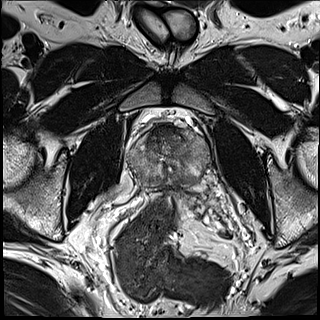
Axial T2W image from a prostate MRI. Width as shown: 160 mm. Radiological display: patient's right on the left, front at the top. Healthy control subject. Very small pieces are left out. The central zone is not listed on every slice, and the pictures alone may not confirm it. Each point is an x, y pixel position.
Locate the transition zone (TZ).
(166, 149).
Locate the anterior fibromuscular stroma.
(160, 130).
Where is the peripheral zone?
(149, 172); (195, 156).